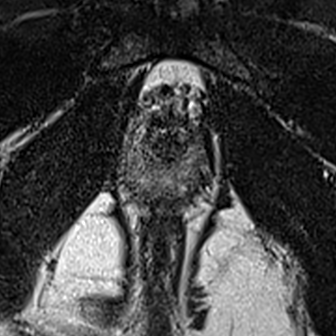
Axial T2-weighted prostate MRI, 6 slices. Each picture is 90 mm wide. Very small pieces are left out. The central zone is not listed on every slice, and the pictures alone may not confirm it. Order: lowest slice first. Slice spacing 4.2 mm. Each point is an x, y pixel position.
Picture 1. Position of the peripheral zone (PZ): (168, 181).
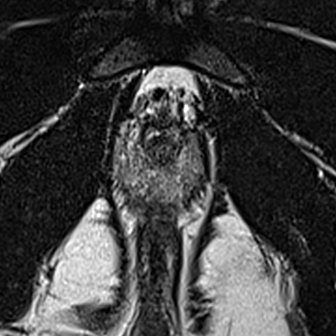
Picture 2. Position of the peripheral zone (PZ): (156, 184).
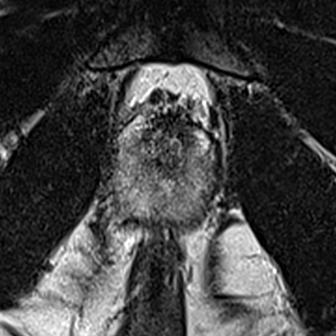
Picture 3. Peripheral zone (PZ): right part (135, 190); left part (191, 195).
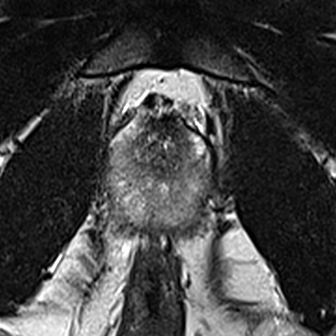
Picture 4. Peripheral zone (PZ): right part (135, 198); left part (184, 195).
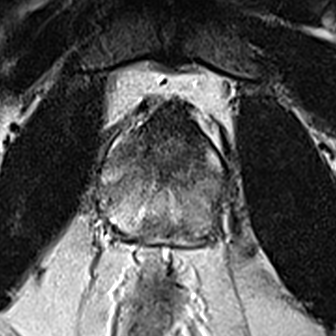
Picture 5. The peripheral zone (PZ) lies on both sides: on the right at (129, 199); on the left at (199, 207).
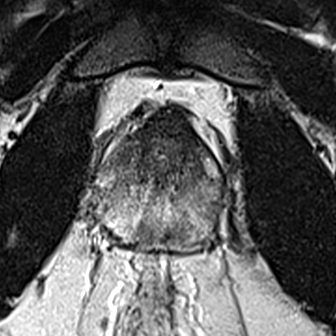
Picture 6. Peripheral zone (PZ): right part (122, 200); left part (202, 207).
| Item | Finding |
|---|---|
| Gland | 32 x 32 mm (transverse x anteroposterior) on picture 5 |
| Transition zone | about 25% of the outlined gland |
| Peripheral zone | about 65% of the outlined gland |